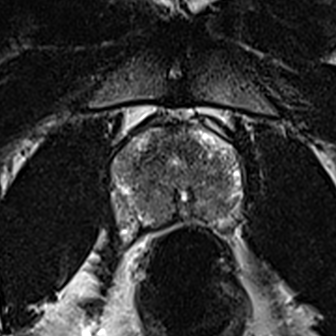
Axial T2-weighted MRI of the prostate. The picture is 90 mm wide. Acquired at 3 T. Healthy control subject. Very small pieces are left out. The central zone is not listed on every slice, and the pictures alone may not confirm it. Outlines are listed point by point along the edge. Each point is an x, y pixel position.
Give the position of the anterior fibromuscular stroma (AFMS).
Outline (166, 126) (190, 126) (189, 134) (163, 138).
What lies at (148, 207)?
The peripheral zone.
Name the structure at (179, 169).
The transition zone.